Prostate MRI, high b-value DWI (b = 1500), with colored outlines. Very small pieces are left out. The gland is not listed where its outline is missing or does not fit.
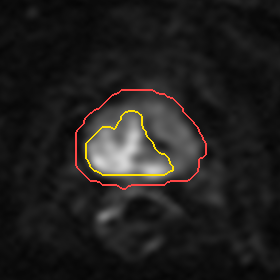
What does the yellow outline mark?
A lesion in the right side of the gland, crossing the midline.
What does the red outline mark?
The prostate.
The lesion is markedly hyperintense to the adjacent prostate tissue.